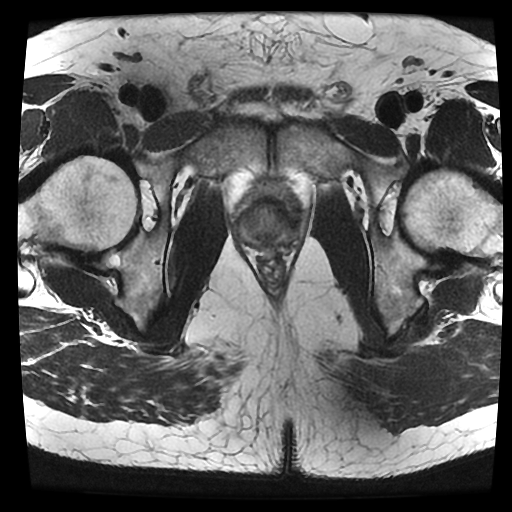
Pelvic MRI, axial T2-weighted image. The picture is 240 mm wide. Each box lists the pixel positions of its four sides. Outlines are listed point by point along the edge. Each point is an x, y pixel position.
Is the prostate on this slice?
Yes.
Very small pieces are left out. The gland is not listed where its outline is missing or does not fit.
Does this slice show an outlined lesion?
Yes, one.
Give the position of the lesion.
Outline (288, 186) (306, 204) (305, 224) (297, 233) (288, 231) (282, 223) (280, 198).
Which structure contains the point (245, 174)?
The periprostatic fat.
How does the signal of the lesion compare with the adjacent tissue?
Mildly hypointense.
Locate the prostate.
Outline (263, 179) (289, 181) (311, 202) (307, 239) (289, 256) (262, 256) (232, 235) (234, 206).
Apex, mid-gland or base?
Mid-gland.
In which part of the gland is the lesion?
In the left side of the gland.